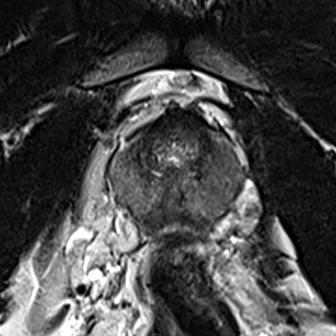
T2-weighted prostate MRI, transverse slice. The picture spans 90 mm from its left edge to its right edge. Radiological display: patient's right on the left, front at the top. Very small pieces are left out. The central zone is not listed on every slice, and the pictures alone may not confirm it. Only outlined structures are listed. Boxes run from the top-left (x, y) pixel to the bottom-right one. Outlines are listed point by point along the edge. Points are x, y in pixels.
The peripheral zone (PZ) lies on both sides: on the right at box (115, 132) to (158, 221); on the left at box (195, 136) to (242, 221). Transition zone (TZ): box (145, 124) to (210, 178). Anterior fibromuscular stroma (AFMS): outline 179,115 193,115 208,131 188,128 184,124 160,124 155,128 149,128 149,124 160,119. The gland measures 34 mm transverse by 31 mm anteroposterior on this slice.